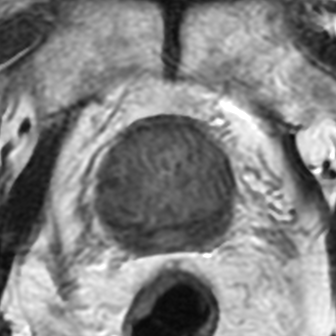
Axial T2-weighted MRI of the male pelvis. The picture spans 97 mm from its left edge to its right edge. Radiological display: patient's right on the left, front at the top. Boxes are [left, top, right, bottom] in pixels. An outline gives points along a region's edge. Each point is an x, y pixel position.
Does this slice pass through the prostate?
Yes.
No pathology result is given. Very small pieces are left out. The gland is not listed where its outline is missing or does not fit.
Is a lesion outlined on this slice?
No.
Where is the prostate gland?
Box [98, 118, 234, 256].
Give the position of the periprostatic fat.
Outline 125,74 158,75 218,90 250,116 267,147 273,181 270,213 251,238 234,239 229,231 234,182 218,135 168,109 118,129 90,162 88,189 94,212 119,261 77,262 69,256 57,213 65,131 80,103 104,82.
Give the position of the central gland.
Box [107, 122, 228, 231].